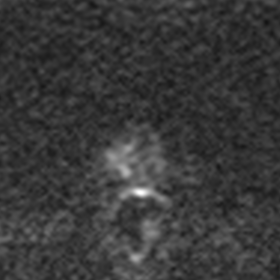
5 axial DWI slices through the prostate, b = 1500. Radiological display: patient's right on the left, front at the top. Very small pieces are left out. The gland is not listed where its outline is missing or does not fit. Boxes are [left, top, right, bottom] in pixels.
Picture 1. Prostate: box [92, 106, 196, 210]. The lesion is in the left side of the gland, crossing the midline, at box [131, 142, 181, 198].
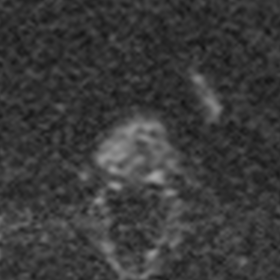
Picture 2. Position of the prostate: box [83, 101, 205, 195]. The lesion is in the left side of the gland, at box [146, 130, 190, 184].
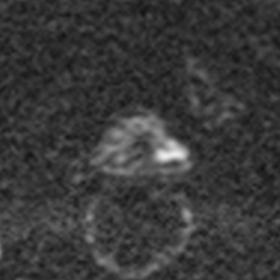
Picture 3. Prostate: box [80, 94, 214, 190]. The lesion lies in the left side of the gland: box [146, 124, 202, 178].
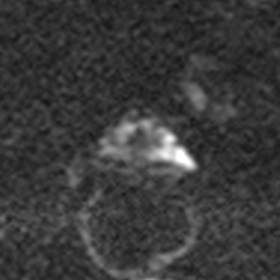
Picture 4. Prostate: box [89, 91, 220, 192]. The lesion (left side of the gland): box [143, 121, 205, 181].
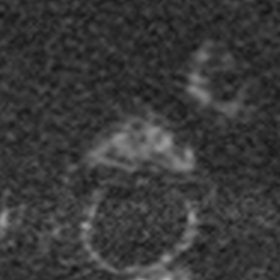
Picture 5. The prostate is at box [89, 97, 217, 195]. The lesion (left side of the gland): box [149, 130, 202, 181].
Summary: The lesion: left side of the gland, outlined on pictures 1 to 5; markedly hyperintense to the adjacent tissue on picture 4.